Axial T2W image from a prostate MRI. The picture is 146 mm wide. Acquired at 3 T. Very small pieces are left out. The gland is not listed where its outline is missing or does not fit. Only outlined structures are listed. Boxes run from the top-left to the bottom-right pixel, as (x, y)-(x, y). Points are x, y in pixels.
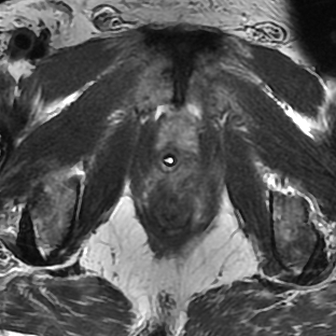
{"level": "apex", "prostate": "box (150, 111)-(206, 181)", "periprostatic adipose tissue": "(163, 110); anterior to the gland", "lesion": "none outlined"}